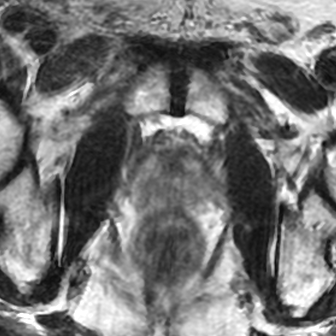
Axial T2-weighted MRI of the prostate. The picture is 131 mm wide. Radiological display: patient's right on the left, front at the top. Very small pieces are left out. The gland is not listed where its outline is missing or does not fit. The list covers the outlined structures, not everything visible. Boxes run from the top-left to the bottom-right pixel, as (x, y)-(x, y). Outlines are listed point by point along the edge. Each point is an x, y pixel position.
{"level": "apex", "prostate": "box (122, 135)-(218, 213)", "periprostatic adipose tissue": "outline (161, 109) (197, 113) (211, 119) (216, 124) (212, 141) (205, 142) (192, 133) (169, 131) (159, 131) (145, 138) (138, 128) (138, 116); anterior to the gland; 8 mm thick in the anterior midline", "lesion": "posterior gland on both sides of the midline; box (146, 175)-(194, 206); 20 x 12 mm", "gland size": "38 x 30 mm (transverse x anteroposterior)"}